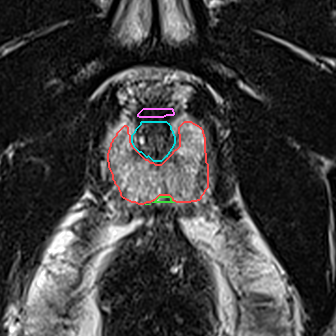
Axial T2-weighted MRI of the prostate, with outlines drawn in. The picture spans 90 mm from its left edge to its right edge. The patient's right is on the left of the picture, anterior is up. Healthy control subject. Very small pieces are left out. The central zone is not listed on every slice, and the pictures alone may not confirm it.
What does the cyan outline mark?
The transition zone (TZ).
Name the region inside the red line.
The peripheral zone.
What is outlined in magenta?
The anterior fibromuscular stroma.
The transition zone makes up about 20% of the gland's cross-section. The peripheral zone has higher T2 signal than the transition zone.